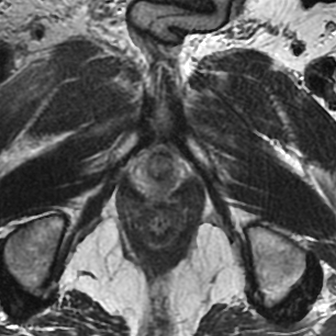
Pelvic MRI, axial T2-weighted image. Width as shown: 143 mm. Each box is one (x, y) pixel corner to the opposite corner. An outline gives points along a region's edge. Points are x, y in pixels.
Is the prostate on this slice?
No. The slice lies below the apex of the gland.